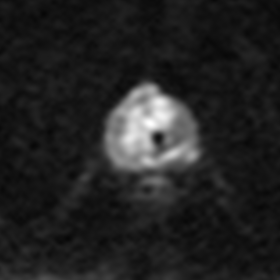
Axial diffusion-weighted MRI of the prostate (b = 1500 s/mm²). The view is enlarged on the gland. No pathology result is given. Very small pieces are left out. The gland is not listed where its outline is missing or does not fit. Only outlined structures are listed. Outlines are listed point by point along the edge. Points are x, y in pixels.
Position of the prostate: outline 138,72 161,72 194,91 209,113 214,159 193,185 125,185 94,165 94,109. The lesion is in the right side of the gland, crossing the midline, at outline 131,91 172,91 177,96 177,128 156,139 152,159 123,159 111,148 116,114. It takes up about 30% of the gland's cross-section. Relative to the tissue around it, it is markedly hyperintense.